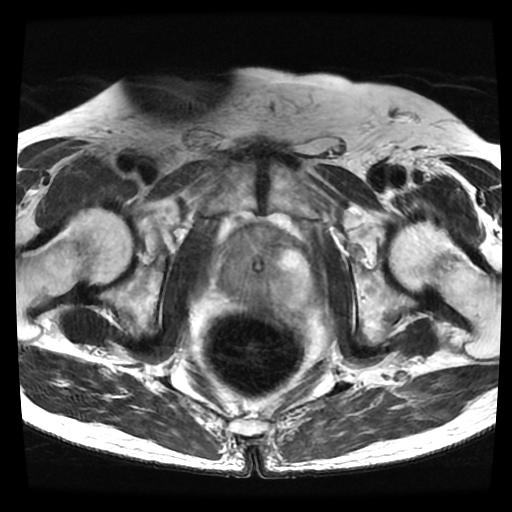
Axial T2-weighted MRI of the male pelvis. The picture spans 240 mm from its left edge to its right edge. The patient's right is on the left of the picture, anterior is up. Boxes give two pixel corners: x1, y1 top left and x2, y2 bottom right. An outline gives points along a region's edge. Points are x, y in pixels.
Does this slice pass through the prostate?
Yes.
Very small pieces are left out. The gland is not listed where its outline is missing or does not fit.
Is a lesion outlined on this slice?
Yes, one.
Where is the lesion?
Outline 235,248 242,248 248,253 250,270 239,294 226,297 220,292 217,279 223,261.
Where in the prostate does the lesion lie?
In the right side of the gland.
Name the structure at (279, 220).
The periprostatic adipose tissue.
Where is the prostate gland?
Outline 240,228 270,228 301,244 320,280 321,301 314,314 264,318 231,306 215,293 213,279 223,248.